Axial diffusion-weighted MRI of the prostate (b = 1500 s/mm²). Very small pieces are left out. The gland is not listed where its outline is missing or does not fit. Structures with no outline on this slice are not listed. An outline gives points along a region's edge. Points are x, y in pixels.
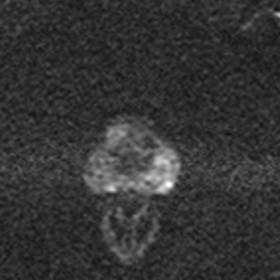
The prostate is at outline 119,116 143,118 181,150 185,160 183,179 168,198 155,199 140,193 95,195 85,189 83,177 87,159 100,138 104,123. The lesion is in the left posterior gland, crossing the midline, at outline 159,144 171,148 181,162 173,189 167,193 148,193 138,189 97,189 97,175 107,171 134,171 148,161 150,152. It occupies about 35% of the gland on this slice. It is hyperintense to the adjacent prostate tissue.